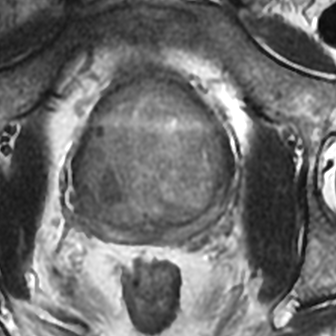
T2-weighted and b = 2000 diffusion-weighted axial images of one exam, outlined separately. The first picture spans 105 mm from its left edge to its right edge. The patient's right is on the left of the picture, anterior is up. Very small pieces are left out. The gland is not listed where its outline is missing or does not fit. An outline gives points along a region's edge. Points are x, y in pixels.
T2: lesion at outline 106,166 115,168 122,183 118,207 103,207 96,201 96,186.
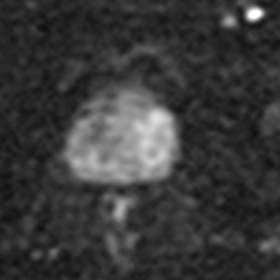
DWI: lesion at outline 147,104 180,116 180,139 166,176 139,176 123,160 123,121.
The lesion outlined on T2 is in the right posterior central gland and measures 13 x 8 mm. The lesion outlined on DWI is in the left side of the gland.